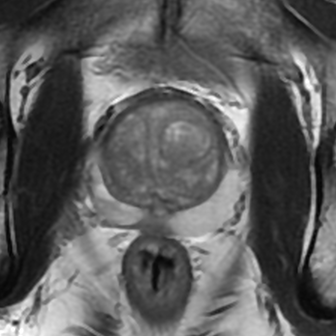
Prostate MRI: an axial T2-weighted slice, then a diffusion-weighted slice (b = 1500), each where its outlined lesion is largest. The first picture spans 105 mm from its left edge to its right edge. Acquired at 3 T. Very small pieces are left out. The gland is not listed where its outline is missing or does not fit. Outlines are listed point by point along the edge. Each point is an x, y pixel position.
T2: lesion at outline 115,155 120,157 127,172 152,197 152,204 128,204 111,191 110,174.
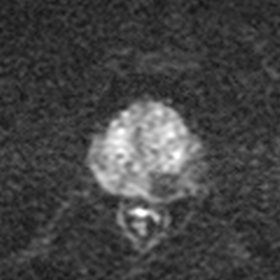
DWI: lesion at outline 110,118 120,118 135,129 142,143 144,168 160,184 158,204 110,198 95,185 86,164 86,142 100,123.
The lesion outlined on T2 is in the right posterior central gland and measures 19 x 9 mm. The lesion outlined on DWI is in the right side of the gland.